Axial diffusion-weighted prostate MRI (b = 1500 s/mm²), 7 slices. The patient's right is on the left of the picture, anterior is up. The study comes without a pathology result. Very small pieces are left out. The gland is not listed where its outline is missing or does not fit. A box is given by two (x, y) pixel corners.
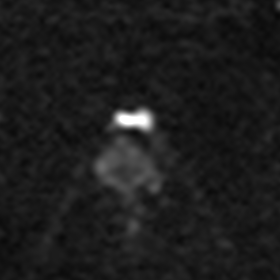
Picture 1. Prostate gland: box (86, 99)-(169, 205). The lesion lies in the anterior gland on both sides of the midline: box (98, 99)-(162, 133).
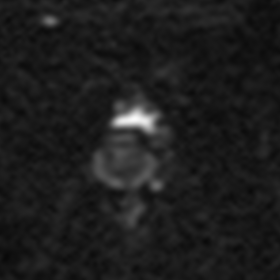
Picture 2. Prostate gland: box (74, 95)-(177, 198). The lesion is in the left anterior gland, crossing the midline, at box (109, 95)-(161, 137).
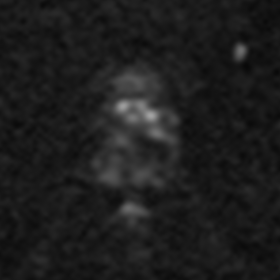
Picture 3. Position of the prostate gland: box (82, 73)-(196, 201). The lesion lies in the anterior gland on both sides of the midline: box (109, 88)-(165, 130).
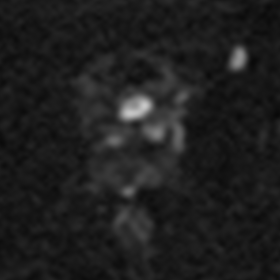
Picture 4. The lesion lies in the prostate region, mostly left of the midline: box (116, 84)-(196, 160).
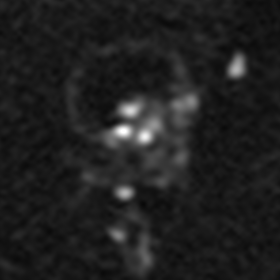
Picture 5. The prostate gland is at box (74, 80)-(211, 213). The lesion lies in the gland on both sides of the midline: box (74, 80)-(211, 213).
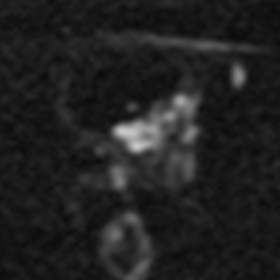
Picture 6. Prostate gland: box (93, 80)-(211, 201). The lesion lies in the left side of the gland, crossing the midline: box (93, 80)-(211, 201).
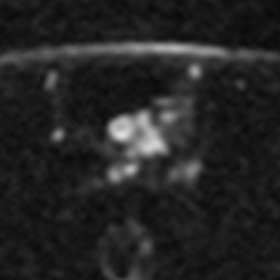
Picture 7. Position of the prostate gland: box (90, 80)-(214, 194). The lesion is in the gland on both sides of the midline, at box (90, 80)-(214, 194).
{"lesion": "gland on both sides of the midline; pictures 1 to 7, largest on picture 5"}